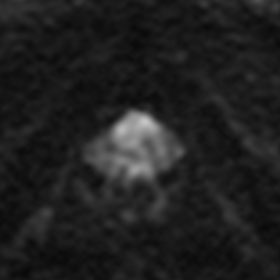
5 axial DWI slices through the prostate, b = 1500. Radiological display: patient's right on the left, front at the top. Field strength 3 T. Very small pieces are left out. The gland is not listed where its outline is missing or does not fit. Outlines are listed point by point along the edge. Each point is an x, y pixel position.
Picture 1. Position of the prostate: outline 120,99 154,100 195,134 194,158 161,187 99,191 68,160 68,137 85,131. The lesion is in the anterior gland on both sides of the midline, at outline 128,104 146,104 165,116 165,135 138,158 113,154 101,145 101,127.
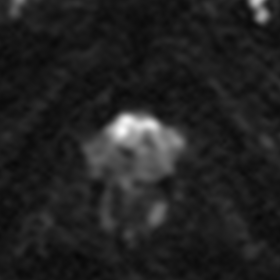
Picture 2. The prostate is at outline 123,90 161,90 172,98 181,121 198,139 198,159 189,172 160,187 92,187 80,182 69,148 90,126 90,113 101,98. The lesion (anterior gland on both sides of the midline): outline 134,100 154,100 162,105 165,132 150,137 142,147 129,151 109,150 101,142 101,116.
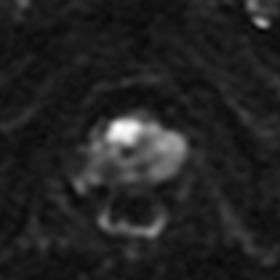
Picture 3. The prostate is at outline 113,96 150,96 171,125 191,133 191,161 168,194 77,195 68,178 68,144 90,113. The lesion lies in the anterior gland on both sides of the midline: outline 123,108 139,108 148,116 147,139 135,154 113,154 96,144 101,116.
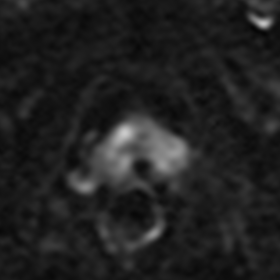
Picture 4. The prostate is at outline 139,101 201,133 204,165 187,182 153,197 77,197 65,181 69,155 102,115. The lesion lies in the right anterior gland, crossing the midline: outline 134,112 140,112 147,123 148,138 144,149 140,151 109,150 108,127 120,115 129,115.
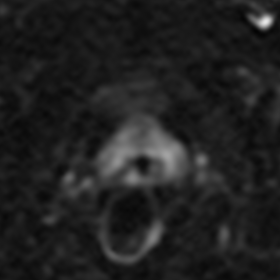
Picture 5. Position of the prostate: outline 134,100 165,101 177,124 197,140 198,184 189,197 109,197 91,189 83,174 87,145.
The lesion is in the anterior gland on both sides of the midline, on pictures 1 to 4; markedly hyperintense to the adjacent tissue on picture 2.